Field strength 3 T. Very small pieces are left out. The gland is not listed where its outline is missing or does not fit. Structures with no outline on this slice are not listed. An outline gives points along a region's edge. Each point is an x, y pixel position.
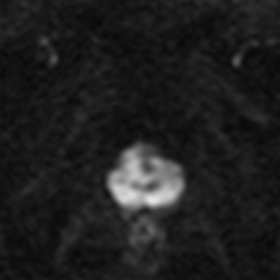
DWI of the prostate at b = 1500 s/mm², axial slice. The prostate gland is at outline 133,139 151,139 166,146 191,168 201,184 201,197 191,211 163,220 115,220 105,213 95,187 98,173 114,149. The lesion lies in the posterior gland on both sides of the midline: outline 111,167 129,171 144,189 161,177 178,177 187,180 192,191 188,201 168,211 121,214 105,195 105,177. It occupies about 40% of the gland on this slice. It is hyperintense to the adjacent prostate tissue.